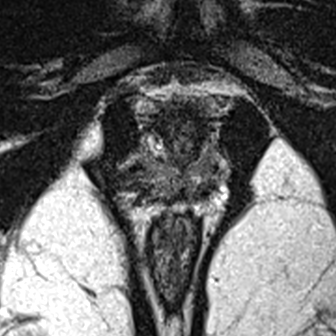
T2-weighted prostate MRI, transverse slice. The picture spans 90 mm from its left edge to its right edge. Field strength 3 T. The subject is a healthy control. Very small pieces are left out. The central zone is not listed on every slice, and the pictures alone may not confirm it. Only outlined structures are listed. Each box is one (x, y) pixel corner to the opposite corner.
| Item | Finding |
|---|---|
| Peripheral zone | box (141, 147) to (221, 199) |